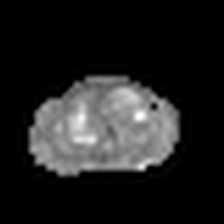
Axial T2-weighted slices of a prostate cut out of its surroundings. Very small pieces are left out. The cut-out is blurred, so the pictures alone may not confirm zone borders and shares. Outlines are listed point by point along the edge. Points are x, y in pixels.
Picture 1. Position of the central gland: outline 90,75 124,75 146,88 158,139 144,154 89,166 57,153 50,135 57,100.
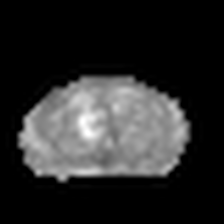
Picture 2. The central gland is at outline 84,76 130,76 155,88 174,115 168,146 142,165 72,165 48,153 36,135 46,96.
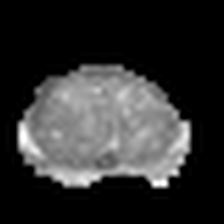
Picture 3. Central gland: outline 83,64 120,64 155,82 180,112 179,142 142,166 72,166 41,153 34,90.
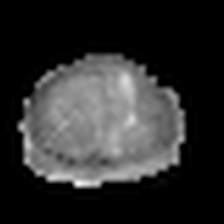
Picture 4. Position of the central gland: outline 88,53 121,53 168,89 169,141 98,166 72,166 36,141 23,101 48,71.
The central gland accounts for about 70% of the outlined gland volume.